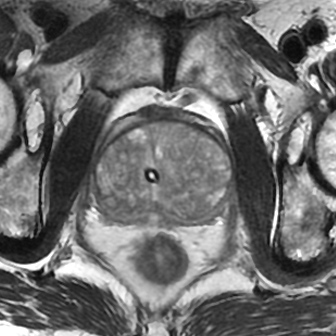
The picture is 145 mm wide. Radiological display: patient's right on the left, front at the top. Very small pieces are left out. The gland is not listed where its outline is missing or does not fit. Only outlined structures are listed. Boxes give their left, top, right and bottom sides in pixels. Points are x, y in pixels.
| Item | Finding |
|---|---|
| Study | Axial T2-weighted MRI of the prostate |
| Level | mid-gland |
| Prostate gland | box left=82, top=104, right=238, bottom=231 |
| Central gland | (168, 168) |
| Periprostatic fat | (193, 98); anterior to the gland; 7 mm thick in the anterior midline |
| Lesion | none outlined |
| Gland size | 67 x 55 mm (transverse x anteroposterior) |
| Central gland share | about 75% of the gland's area |